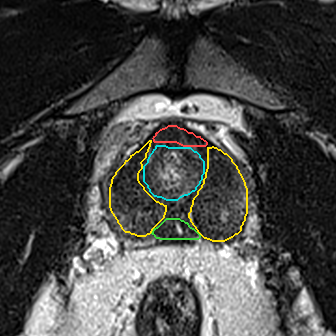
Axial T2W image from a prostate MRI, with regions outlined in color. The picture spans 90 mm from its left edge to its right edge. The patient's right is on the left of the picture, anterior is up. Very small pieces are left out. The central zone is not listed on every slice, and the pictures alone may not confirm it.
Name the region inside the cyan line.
The transition zone.
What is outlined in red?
The anterior fibromuscular stroma.
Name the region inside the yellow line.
The peripheral zone (PZ).
The gland measures 37 mm transverse by 31 mm anteroposterior on this slice. The transition zone makes up about 25% of the gland's cross-section.